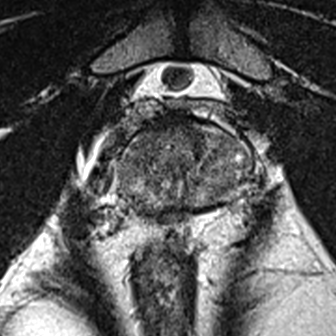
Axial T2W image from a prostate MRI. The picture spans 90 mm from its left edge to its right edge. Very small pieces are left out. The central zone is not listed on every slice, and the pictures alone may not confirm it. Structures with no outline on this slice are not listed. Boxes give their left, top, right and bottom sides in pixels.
- The peripheral zone lies on both sides: on the right at box left=120, top=132, right=170, bottom=209; on the left at box left=189, top=123, right=249, bottom=205.
- Transition zone (TZ): box left=157, top=130, right=204, bottom=179.
- Position of the anterior fibromuscular stroma (AFMS): box left=150, top=119, right=194, bottom=128.
- The transition zone makes up about 20% of the gland's cross-section.